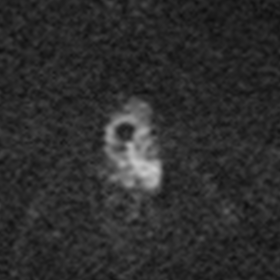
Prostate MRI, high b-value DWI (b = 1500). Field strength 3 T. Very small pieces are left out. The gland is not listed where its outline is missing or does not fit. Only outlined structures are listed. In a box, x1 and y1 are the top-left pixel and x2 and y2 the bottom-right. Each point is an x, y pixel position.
Position of the prostate gland: box x1=95 y1=107 x2=170 y2=197. The lesion (left posterior gland): (146, 171). It is hyperintense to the adjacent prostate tissue.